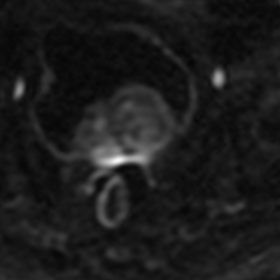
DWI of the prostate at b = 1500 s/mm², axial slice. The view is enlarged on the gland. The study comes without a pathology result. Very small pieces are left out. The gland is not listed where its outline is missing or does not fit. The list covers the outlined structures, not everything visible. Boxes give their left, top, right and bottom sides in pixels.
Position of the prostate gland: box left=72, top=82, right=181, bottom=171. This slice has no outlined lesion.